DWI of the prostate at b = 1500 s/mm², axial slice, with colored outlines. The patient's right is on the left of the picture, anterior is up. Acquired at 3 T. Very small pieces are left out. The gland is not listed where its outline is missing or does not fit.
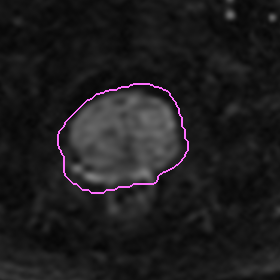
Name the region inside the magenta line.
The prostate gland.